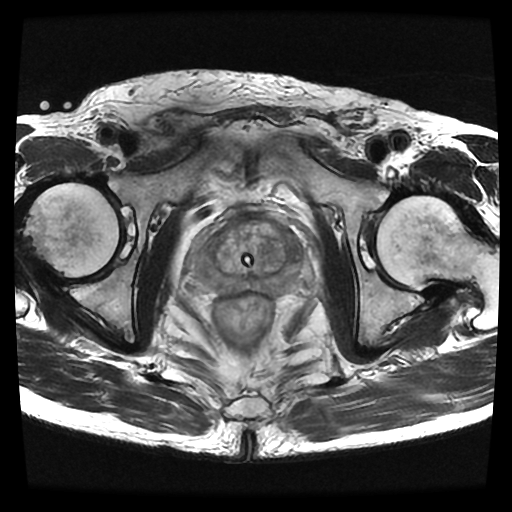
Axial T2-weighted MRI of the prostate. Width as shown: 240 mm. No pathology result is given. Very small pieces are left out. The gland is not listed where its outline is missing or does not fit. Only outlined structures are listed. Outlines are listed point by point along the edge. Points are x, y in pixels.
{"level": "mid-gland", "prostate": "outline 236,208 270,209 296,230 304,277 291,290 226,295 206,287 195,276 190,266 195,242 217,215", "central gland": "outline 244,217 271,220 284,243 281,265 260,277 225,272 214,260 221,231", "periprostatic fat": "outline 207,172 237,181 245,189 283,181 311,201 319,219 324,245 325,277 319,288 312,286 299,236 293,227 260,204 240,202 220,209 195,236 186,252 178,287 174,294 167,293 165,272 177,227 197,181; anterior to and on both sides of the gland; 6 mm thick in the anterior midline", "lesion": "left central gland; outline 267,247 276,247 279,250 279,258 274,266 261,267 262,253; 12 x 8 mm", "gland size": "52 x 40 mm (transverse x anteroposterior)"}